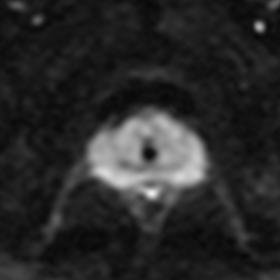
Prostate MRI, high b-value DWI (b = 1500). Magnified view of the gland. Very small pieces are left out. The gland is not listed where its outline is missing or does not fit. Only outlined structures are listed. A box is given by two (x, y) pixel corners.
{"prostate": "box (84, 108)-(207, 199)", "lesion": "none outlined"}